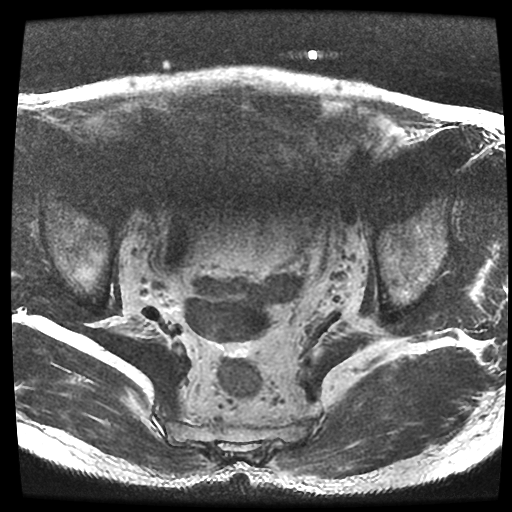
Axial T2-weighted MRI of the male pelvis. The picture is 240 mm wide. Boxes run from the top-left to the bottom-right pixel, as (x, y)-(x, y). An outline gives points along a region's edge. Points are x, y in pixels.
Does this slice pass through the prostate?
No. The slice lies above the base of the gland.